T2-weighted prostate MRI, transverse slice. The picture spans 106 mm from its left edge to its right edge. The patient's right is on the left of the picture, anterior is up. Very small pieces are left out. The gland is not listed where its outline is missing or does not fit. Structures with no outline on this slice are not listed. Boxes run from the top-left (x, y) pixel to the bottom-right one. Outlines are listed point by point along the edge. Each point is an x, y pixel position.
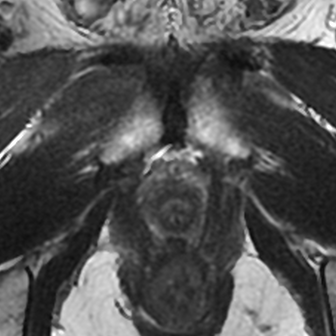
- Level: apex.
- The prostate is at box (140, 163) to (209, 243).
- Position of the periprostatic adipose tissue: outline 165,145 198,148 206,158 200,164 174,161 139,164 139,159 148,151. It lies anterior to the gland. Anterior midline fat thickness: 5 mm.
- No lesion is outlined on this slice.